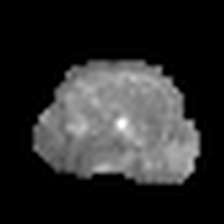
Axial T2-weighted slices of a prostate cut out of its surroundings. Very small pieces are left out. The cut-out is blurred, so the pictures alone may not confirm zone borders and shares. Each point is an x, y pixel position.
Picture 1. Peripheral zone: (172, 167).
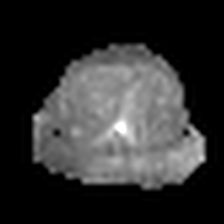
Picture 2. Peripheral zone: (107, 165).
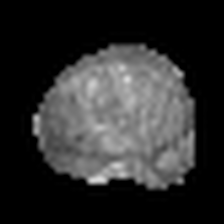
Picture 3. Peripheral zone: (161, 169).
Summary: The central gland accounts for about 70% of the outlined gland volume. About 30% of the outlined gland is peripheral zone.